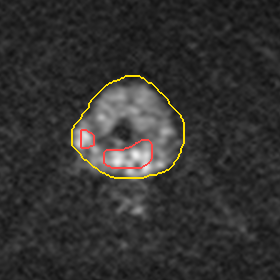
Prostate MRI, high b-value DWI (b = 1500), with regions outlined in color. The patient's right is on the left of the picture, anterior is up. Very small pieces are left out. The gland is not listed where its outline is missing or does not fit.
- Outlined in yellow: the prostate.
- Outlined in red: a lesion in the posterior gland on both sides of the midline, in 2 parts on this slice.
Relative to the tissue around it, the lesion is hyperintense.